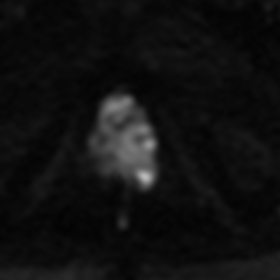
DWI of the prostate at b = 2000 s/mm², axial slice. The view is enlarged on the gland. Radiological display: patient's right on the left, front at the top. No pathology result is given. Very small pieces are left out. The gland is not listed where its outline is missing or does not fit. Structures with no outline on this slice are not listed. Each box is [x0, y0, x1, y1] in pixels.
The prostate gland is at box [87, 81, 172, 200]. The lesion is in the gland on both sides of the midline, at box [94, 115, 166, 194]. It occupies about 55% of the gland on this slice. Relative to the tissue around it, it is hyperintense.